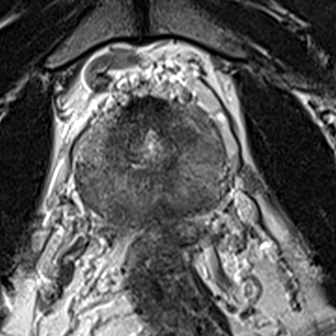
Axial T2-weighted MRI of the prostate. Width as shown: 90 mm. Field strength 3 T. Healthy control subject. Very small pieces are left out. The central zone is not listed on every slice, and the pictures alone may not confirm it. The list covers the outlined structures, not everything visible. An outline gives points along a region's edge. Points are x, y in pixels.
Findings: Peripheral zone: outline (173, 105) (198, 110) (227, 148) (229, 179) (218, 199) (204, 211) (138, 224) (107, 217) (86, 202) (74, 182) (74, 167) (87, 133) (115, 110) (121, 114) (108, 136) (108, 152) (128, 174) (173, 174) (192, 165) (192, 129) (171, 111). Transition zone (TZ): outline (133, 113) (184, 117) (193, 128) (194, 150) (180, 160) (157, 162) (113, 147) (109, 135). The central zone (CZ) is at outline (110, 148) (159, 163) (181, 159) (193, 150) (194, 160) (190, 166) (171, 172) (129, 174) (115, 162). Anterior fibromuscular stroma (AFMS): outline (140, 97) (159, 97) (169, 106) (147, 112) (123, 112) (126, 105). On this slice the prostate is 41 mm wide and 34 mm front to back. The transition zone makes up about 20% of the gland's cross-section.